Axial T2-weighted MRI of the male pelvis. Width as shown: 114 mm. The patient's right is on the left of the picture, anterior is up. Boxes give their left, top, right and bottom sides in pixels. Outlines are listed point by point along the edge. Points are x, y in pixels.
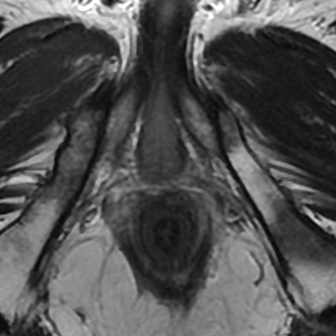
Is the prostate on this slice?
No. The slice is inferior to the prostate apex.